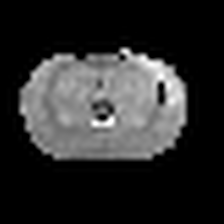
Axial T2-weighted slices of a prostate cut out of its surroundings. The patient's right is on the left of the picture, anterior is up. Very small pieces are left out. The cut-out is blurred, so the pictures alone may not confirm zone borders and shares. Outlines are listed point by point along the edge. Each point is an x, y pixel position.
Picture 1. The peripheral zone (PZ) is at outline 128,49 173,66 186,84 186,124 175,146 146,160 60,160 43,153 26,130 20,90 44,60 58,54 73,56 48,85 47,112 66,136 127,137 153,122 164,86 140,60 126,58 122,50.
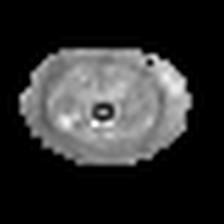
Picture 2. Position of the peripheral zone (PZ): outline 61,49 73,52 59,63 52,80 42,87 42,111 62,137 73,138 96,149 122,148 133,138 149,137 154,128 164,122 164,86 152,62 145,55 157,55 169,61 185,77 192,97 185,131 168,148 134,165 78,165 44,148 41,140 32,136 20,113 20,95 30,85 31,73 49,55.
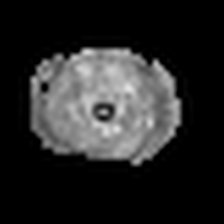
Picture 3. The peripheral zone (PZ) lies on both sides: on the right at outline 55,55 62,56 58,69 42,87 42,122 73,152 64,154 44,148 31,129 31,79 37,67; on the left at outline 155,62 175,79 175,95 181,104 181,121 175,135 157,154 141,164 133,164 132,156 140,153 157,136 170,103 164,80 154,69.
Summary: The central gland accounts for about 65% of the outlined gland volume.